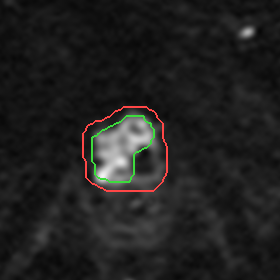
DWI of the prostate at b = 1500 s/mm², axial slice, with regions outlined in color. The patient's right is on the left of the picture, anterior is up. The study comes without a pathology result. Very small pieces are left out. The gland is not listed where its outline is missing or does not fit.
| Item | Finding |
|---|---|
| Red | prostate gland |
| Green | a lesion in the gland on both sides of the midline |
The lesion is markedly hyperintense to the adjacent prostate tissue.